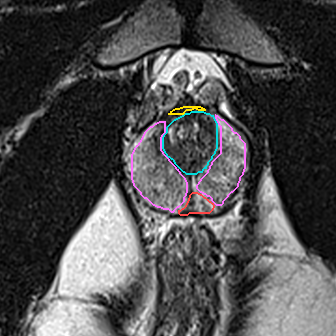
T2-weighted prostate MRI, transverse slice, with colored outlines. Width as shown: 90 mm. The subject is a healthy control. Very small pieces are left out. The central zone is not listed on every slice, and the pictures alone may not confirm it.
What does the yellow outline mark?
The anterior fibromuscular stroma (AFMS).
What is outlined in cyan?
The transition zone.
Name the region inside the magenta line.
The peripheral zone.
On this slice the prostate is 31 mm wide and 29 mm front to back. The peripheral zone has higher T2 signal than the transition zone.